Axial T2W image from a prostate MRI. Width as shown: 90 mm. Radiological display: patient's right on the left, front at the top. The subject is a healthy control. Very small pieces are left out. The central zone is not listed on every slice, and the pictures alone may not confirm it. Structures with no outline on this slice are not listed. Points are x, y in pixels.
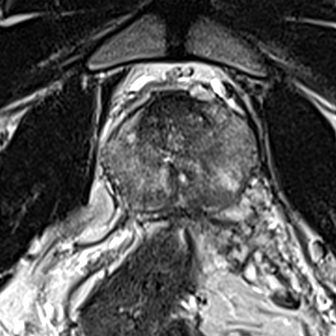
The peripheral zone lies on both sides: on the right at (134, 179); on the left at (229, 155). Position of the transition zone (TZ): (175, 141). Position of the anterior fibromuscular stroma: (164, 106). The gland measures 41 mm transverse by 30 mm anteroposterior on this slice. About 25% of the gland's area here is transition zone. The peripheral zone is hyperintense to the transition zone.